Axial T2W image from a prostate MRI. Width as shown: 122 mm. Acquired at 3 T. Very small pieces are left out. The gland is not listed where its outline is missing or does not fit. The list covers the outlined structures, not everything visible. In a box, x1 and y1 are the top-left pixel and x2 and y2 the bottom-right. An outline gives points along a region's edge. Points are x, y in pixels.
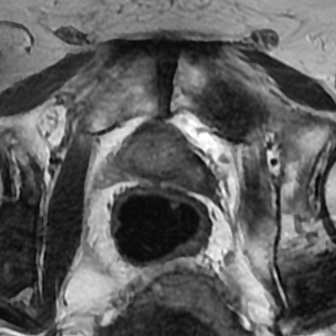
{"prostate": "box x1=112 y1=119 x2=229 y2=207", "periprostatic adipose tissue": "outline 135,108 148,108 150,114 132,126 117,142 107,161 106,184 83,205 82,182 90,134 105,121; outline 183,102 228,139 240,142 243,196 235,222 228,218 230,192 222,171 169,121 169,112; on both sides of the gland; 0.8 times the gland's area", "lesion": "left posterior gland; box x1=167 y1=152 x2=221 y2=200; 21 x 16 mm; about 30% of the gland's cross-section; mildly hypointense to the adjacent tissue", "gland size": "42 x 32 mm (transverse x anteroposterior)"}